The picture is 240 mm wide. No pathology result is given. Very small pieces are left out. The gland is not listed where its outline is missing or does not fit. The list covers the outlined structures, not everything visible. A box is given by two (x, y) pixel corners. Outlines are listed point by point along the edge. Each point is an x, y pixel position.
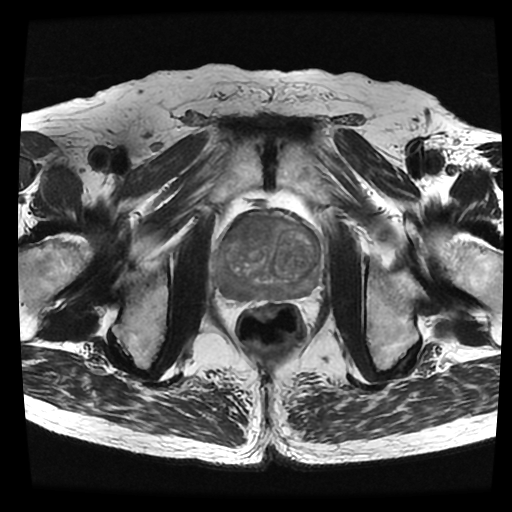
{"study": "Axial T2W image from a prostate MRI", "prostate": "box (216, 209)-(323, 304)", "central gland": "box (225, 211)-(318, 283)", "periprostatic fat": "outline (279, 187) (289, 188) (315, 200) (319, 206) (321, 216) (328, 230) (328, 250) (324, 251) (323, 241) (318, 231) (312, 225) (297, 217) (285, 212) (272, 211) (270, 209) (262, 209) (263, 211) (268, 212) (259, 212) (257, 209) (248, 209) (234, 216) (224, 228) (213, 256) (213, 265) (209, 268) (207, 261) (209, 233) (220, 210) (232, 199) (245, 192) (261, 189) (268, 192); anterior to and on both sides of the gland; 0.3 times the gland's area", "lesion 1": "right anterior central gland; box (238, 215)-(275, 245); 19 x 14 mm; mildly hypointense to the adjacent tissue", "lesion 2": "right posterior peripheral zone; box (220, 278)-(256, 301); 18 x 9 mm; mildly hypointense to the adjacent tissue", "central gland share": "about 60% of the gland's area"}